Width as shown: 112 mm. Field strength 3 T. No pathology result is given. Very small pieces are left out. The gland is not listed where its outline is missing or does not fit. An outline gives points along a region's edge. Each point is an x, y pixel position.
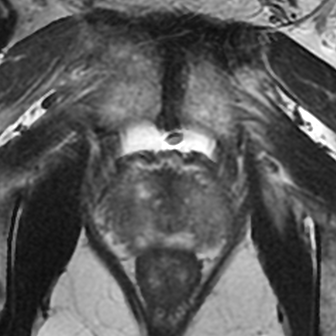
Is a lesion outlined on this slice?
Yes, two separate areas.
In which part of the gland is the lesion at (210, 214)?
In the left posterior gland.
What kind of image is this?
Axial T2W image from a prostate MRI.
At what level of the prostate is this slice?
Mid-gland.
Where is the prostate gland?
Outline (142, 149) (211, 154) (242, 208) (233, 240) (210, 252) (131, 252) (114, 241) (99, 221) (99, 185) (117, 160).
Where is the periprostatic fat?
Outline (138, 119) (155, 120) (165, 131) (187, 127) (209, 131) (221, 138) (221, 150) (217, 154) (194, 150) (122, 152) (121, 136) (125, 128).
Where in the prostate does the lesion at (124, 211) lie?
In the right side of the gland.